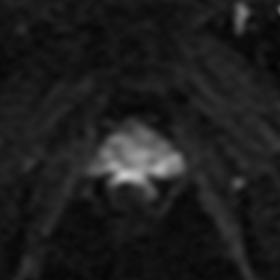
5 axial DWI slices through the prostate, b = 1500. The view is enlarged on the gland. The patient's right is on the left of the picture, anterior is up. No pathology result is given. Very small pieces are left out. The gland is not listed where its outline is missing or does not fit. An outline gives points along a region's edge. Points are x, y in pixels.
Picture 1. Prostate: outline 125,114 152,115 196,144 205,157 197,183 167,195 117,195 92,184 87,179 87,142 103,122. The lesion (left posterior gland): outline 162,148 182,148 195,158 190,175 178,185 146,179 146,157.
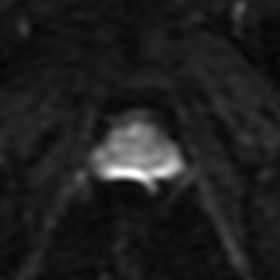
Picture 2. Prostate: outline 133,103 175,119 197,152 197,180 178,199 144,199 121,188 96,188 84,176 84,137 111,107. The lesion is in the left posterior gland, at outline 161,151 176,151 186,160 186,176 178,184 151,184 146,179 146,164.
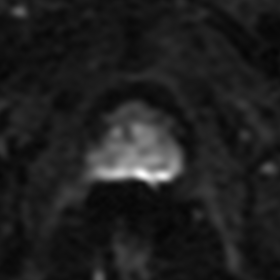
Picture 3. Position of the prostate: outline 128,91 156,92 195,121 195,178 171,196 79,187 79,149 93,134 94,112. The lesion is in the left posterior gland, crossing the midline, at outline 139,162 149,162 156,166 173,166 175,167 175,172 171,180 168,181 156,181 152,184 133,184 131,181 131,169.
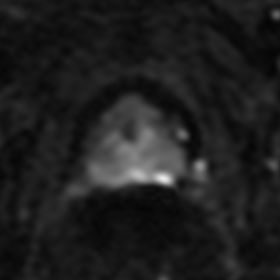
Picture 4. Prostate: outline 134,85 152,89 197,126 194,178 185,199 154,202 144,192 96,199 84,191 76,168 76,134 114,89. The lesion lies in the left posterior gland: outline 155,165 180,167 179,192 160,193 153,187.
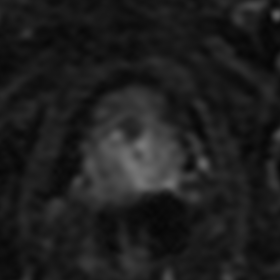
Picture 5. Prostate: outline 114,77 164,82 182,111 199,158 189,195 125,219 88,203 71,166 75,123 95,93.
The prostate has its largest area on picture 5. The lesion: left posterior gland, outlined on pictures 1 to 4, largest on picture 1; hyperintense to the adjacent tissue on picture 1.